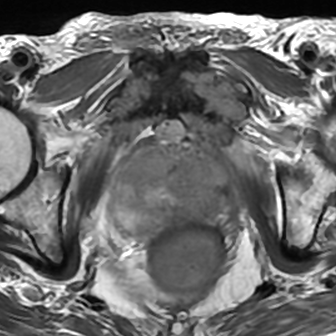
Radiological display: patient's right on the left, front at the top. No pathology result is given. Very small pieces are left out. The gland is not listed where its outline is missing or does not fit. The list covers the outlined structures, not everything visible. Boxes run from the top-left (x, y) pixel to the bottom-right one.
- T2-weighted prostate MRI, transverse slice.
- Position of the prostate gland: box (105, 142) to (235, 235).
- The lesion is in the left side of the gland, at box (162, 157) to (230, 211). It takes up about 30% of the gland's cross-section.